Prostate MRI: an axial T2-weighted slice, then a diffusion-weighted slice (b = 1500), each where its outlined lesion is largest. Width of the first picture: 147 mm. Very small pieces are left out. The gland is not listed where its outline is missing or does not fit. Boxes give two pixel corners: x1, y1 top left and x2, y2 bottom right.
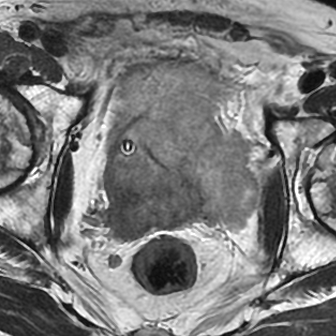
T2: lesion at box x1=101 y1=57 x2=259 y2=242.
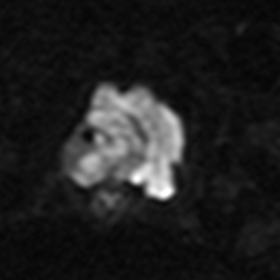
DWI: lesion at box x1=66 y1=81 x2=186 y2=195.
The lesion outlined on T2 is in the gland on both sides of the midline and measures 88 x 68 mm. The lesion outlined on DWI is in the gland on both sides of the midline.